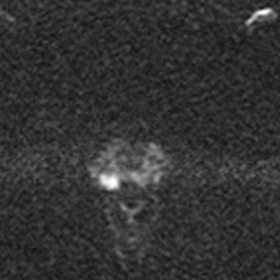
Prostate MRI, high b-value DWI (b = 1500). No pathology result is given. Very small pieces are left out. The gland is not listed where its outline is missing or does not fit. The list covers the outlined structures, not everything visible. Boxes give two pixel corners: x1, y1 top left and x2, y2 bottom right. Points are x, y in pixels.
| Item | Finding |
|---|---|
| Prostate gland | box x1=88 y1=138 x2=173 y2=191 |
| Lesion | right posterior gland; (111, 179); markedly hyperintense to the adjacent tissue |